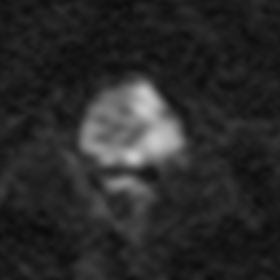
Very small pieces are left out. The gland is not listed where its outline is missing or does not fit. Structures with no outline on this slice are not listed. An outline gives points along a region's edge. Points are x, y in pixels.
Findings: Prostate MRI, high b-value DWI (b = 1500). The prostate gland is at outline 133,61 176,71 194,103 194,148 165,177 97,172 75,136 83,90. The lesion is in the left side of the gland, at outline 141,71 158,81 185,124 184,140 160,163 128,161 128,143 141,129 128,104 128,78. It occupies about 35% of the gland on this slice. Relative to the tissue around it, it is hyperintense.